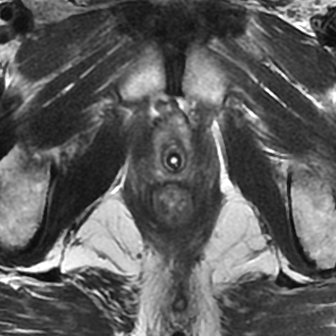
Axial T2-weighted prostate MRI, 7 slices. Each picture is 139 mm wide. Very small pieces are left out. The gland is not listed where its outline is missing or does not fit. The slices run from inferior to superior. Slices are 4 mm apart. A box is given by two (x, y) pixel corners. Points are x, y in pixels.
Picture 1, apex. The prostate is at box (139, 109)-(204, 185).
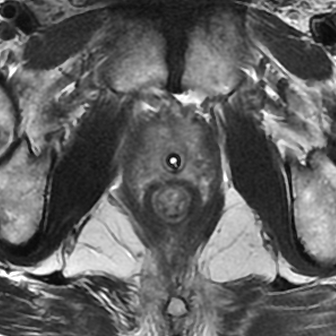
Picture 2, apex. Prostate: box (126, 106)-(217, 189).
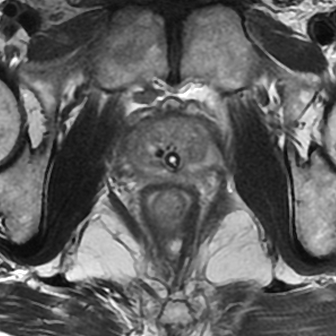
Picture 3, mid-gland. Central gland: (175, 145). The lesion lies in the left central gland: (198, 145).
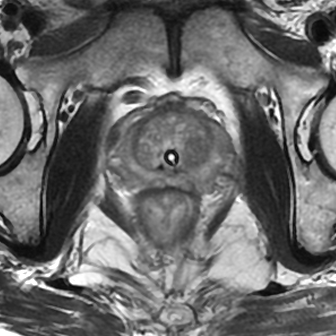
Picture 4, mid-gland. Position of the central gland: (168, 141). The lesion (left central gland): (195, 149).
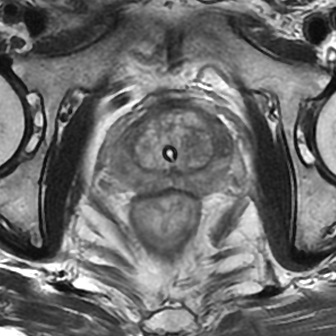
Picture 5, mid-gland. The central gland is at (175, 139). The lesion is in the left central gland, at (194, 151).
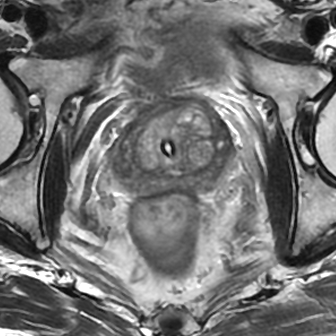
Picture 6. The central gland is at (180, 141). The lesion is in the left central gland, at (196, 155).
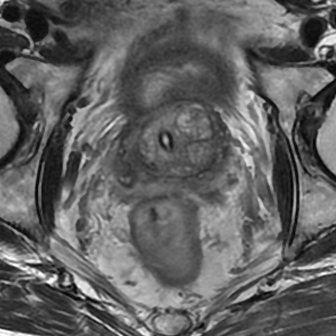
Picture 7. Central gland: (180, 141).
At its widest (picture 7) the gland measures 55 mm transverse by 45 mm anteroposterior. The lesion: left central gland, outlined on pictures 3 to 6, about 1.2 mL; mildly hypointense to the adjacent tissue on picture 4.